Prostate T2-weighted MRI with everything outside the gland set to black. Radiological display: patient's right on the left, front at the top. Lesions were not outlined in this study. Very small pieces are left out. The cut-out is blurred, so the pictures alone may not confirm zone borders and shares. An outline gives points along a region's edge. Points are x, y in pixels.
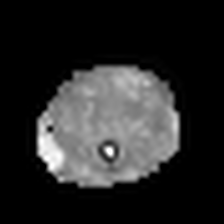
Picture 1. The central gland is at outline 95,64 152,70 176,93 170,130 125,164 68,157 46,125 57,87.
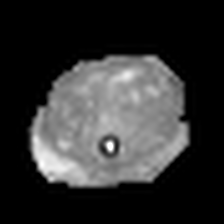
Picture 2. The central gland is at outline 105,55 157,55 185,83 185,114 157,151 99,172 54,151 36,124 59,76.
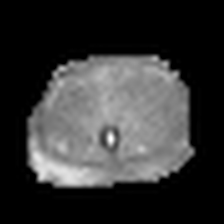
Picture 3. Central gland: outline 90,56 157,56 179,73 189,88 189,124 168,151 135,162 72,162 48,150 38,103 58,67.
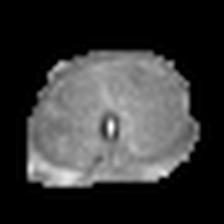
Picture 4. Position of the central gland: outline 95,49 147,49 174,63 190,83 190,130 173,152 56,163 37,145 31,112 49,71.
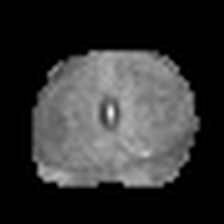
Picture 5. Position of the central gland: outline 95,49 157,50 180,68 195,93 195,120 173,157 112,158 87,168 37,151 31,112 48,70.
About 75% of the outlined gland is central gland.